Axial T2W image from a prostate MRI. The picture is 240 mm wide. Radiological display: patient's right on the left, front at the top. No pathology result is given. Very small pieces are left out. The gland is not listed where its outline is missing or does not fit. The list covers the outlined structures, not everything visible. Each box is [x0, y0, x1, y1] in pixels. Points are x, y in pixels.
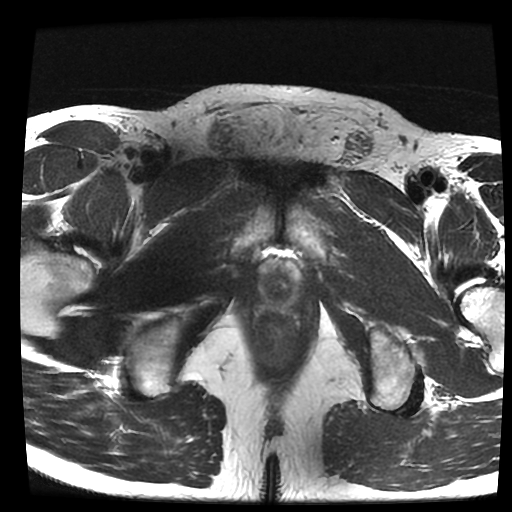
The slice passes through the prostate at the apex. Prostate: box [255, 257, 307, 311]. Position of the central gland: (278, 285). Periprostatic adipose tissue: (268, 251). It is outlined anterior to the prostate. This slice has no outlined lesion.